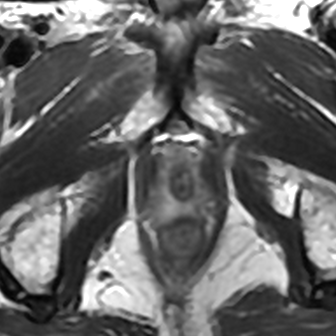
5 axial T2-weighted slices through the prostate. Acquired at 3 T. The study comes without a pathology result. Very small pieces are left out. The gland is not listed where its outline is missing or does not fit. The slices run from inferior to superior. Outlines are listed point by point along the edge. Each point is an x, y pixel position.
Picture 1, apex. Position of the prostate: outline 149,143 221,151 231,172 223,214 146,229 133,201 133,159.
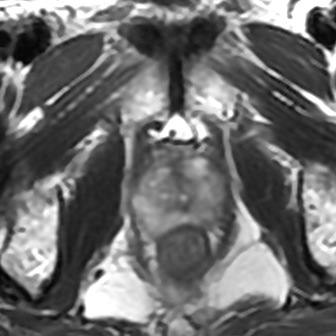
Picture 2, mid-gland. Position of the prostate: outline 185,145 231,167 233,223 219,238 182,231 146,240 129,209 136,177 157,151. The lesion (left peripheral zone): outline 203,170 219,171 226,185 226,214 220,226 208,231 200,226 191,208 194,177.
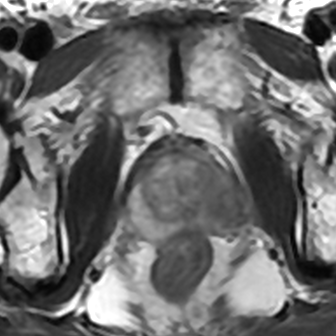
Picture 3, mid-gland. Prostate: outline 172,135 208,135 233,156 251,191 251,222 239,241 205,234 171,234 157,244 140,238 127,208 125,177 143,149. The lesion is in the left peripheral zone, at outline 214,163 222,163 243,191 246,222 241,226 217,227 202,211.
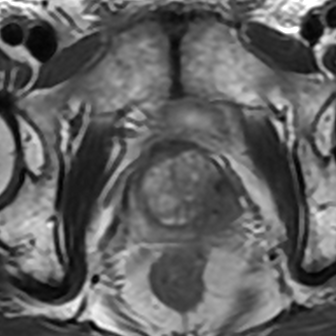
Picture 4, mid-gland. The prostate is at outline 160,138 201,140 242,177 249,210 221,249 164,249 131,232 124,174. The lesion (left posterior peripheral zone): outline 219,178 233,188 236,213 226,227 211,233 197,233 191,227 191,217 201,209 203,198.
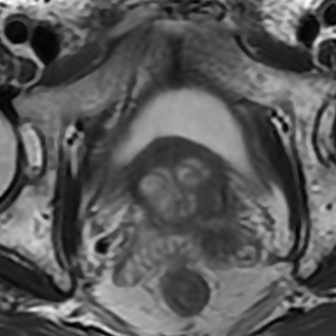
Picture 5, base. Prostate: outline 177,138 198,140 234,169 249,199 241,223 160,240 136,222 126,205 129,169. The lesion is in the left side of the gland, at outline 218,172 227,177 229,191 236,205 234,213 225,219 197,224 203,203 201,186.
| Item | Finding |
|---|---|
| Lesion | left peripheral zone, mid-gland to base; pictures 2 to 5, largest on picture 3; mildly hypointense to the adjacent tissue on picture 3 |